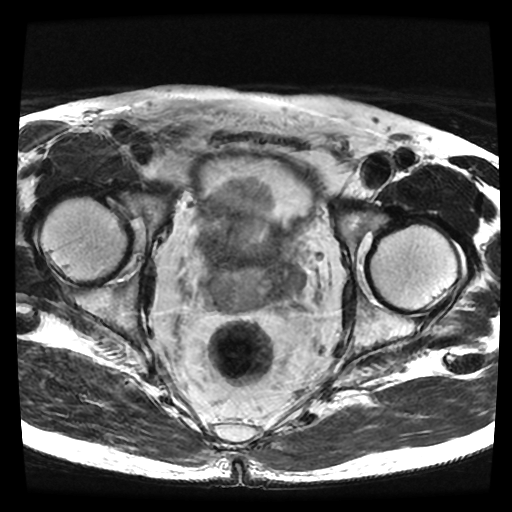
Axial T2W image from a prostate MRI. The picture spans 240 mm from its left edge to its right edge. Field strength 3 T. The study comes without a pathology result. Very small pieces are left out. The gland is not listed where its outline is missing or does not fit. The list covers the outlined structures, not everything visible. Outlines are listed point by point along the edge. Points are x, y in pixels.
The lesion (prostate region, across the midline): outline 214,219 226,240 249,255 301,260 303,289 251,314 215,313 203,294 205,270 196,254 197,239. Size on this slice: 54 x 39 mm.